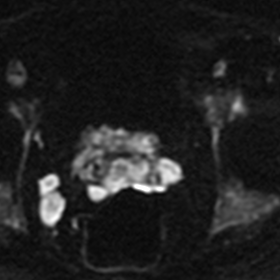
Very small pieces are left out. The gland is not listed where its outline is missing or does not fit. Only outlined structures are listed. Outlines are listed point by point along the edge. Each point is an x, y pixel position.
{"study": "DWI of the prostate at b = 1500 s/mm², axial slice", "prostate": "outline (119, 111) (137, 111) (163, 124) (189, 158) (191, 179) (185, 186) (156, 200) (119, 208) (87, 208) (74, 197) (66, 181) (70, 145) (77, 130) (85, 122) (93, 122)", "lesion": "gland on both sides of the midline; outline (117, 124) (135, 126) (161, 141) (183, 165) (183, 178) (146, 195) (120, 193) (103, 200) (90, 200) (81, 195) (82, 188) (75, 181) (75, 157) (83, 133) (90, 128); about 65% of the gland's cross-section"}